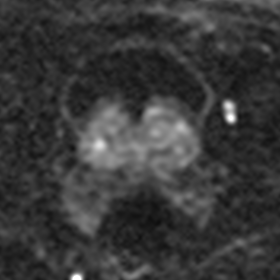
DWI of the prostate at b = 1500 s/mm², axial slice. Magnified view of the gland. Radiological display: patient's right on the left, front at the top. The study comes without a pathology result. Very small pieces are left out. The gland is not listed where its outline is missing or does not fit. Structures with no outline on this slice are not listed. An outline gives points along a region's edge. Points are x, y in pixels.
Position of the prostate: outline (95, 99) (179, 102) (206, 135) (206, 166) (199, 178) (177, 190) (85, 186) (71, 169) (71, 142) (78, 117). No lesion is outlined on this slice.